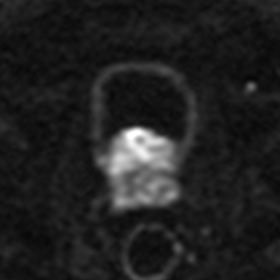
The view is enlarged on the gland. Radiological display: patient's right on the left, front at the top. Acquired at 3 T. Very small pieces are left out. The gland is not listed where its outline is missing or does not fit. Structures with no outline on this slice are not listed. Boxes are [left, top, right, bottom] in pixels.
Prostate MRI, high b-value DWI (b = 1500). Position of the prostate: box [92, 121, 192, 217]. The lesion lies in the anterior gland on both sides of the midline: box [105, 127, 179, 180]. It occupies about 35% of the gland on this slice. It is markedly hyperintense to the adjacent prostate tissue.